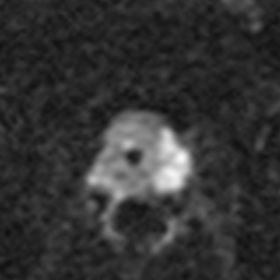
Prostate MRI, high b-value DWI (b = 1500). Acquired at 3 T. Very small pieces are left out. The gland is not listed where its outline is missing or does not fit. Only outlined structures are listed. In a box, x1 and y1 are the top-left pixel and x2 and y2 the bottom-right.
- Position of the prostate gland: box x1=76 y1=96 x2=209 y2=211.
- The lesion lies in the left side of the gland: box x1=142 y1=124 x2=202 y2=201. It takes up about 30% of the gland's cross-section. Relative to the tissue around it, it is hyperintense.